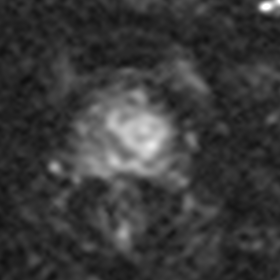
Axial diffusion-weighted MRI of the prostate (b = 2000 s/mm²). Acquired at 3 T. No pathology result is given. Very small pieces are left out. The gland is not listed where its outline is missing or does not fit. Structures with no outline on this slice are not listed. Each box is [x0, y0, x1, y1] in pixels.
Position of the prostate gland: box [61, 83, 190, 183]. The lesion is in the left side of the gland, crossing the midline, at box [101, 102, 175, 161]. It takes up about 30% of the gland's cross-section. Relative to the tissue around it, it is markedly hyperintense.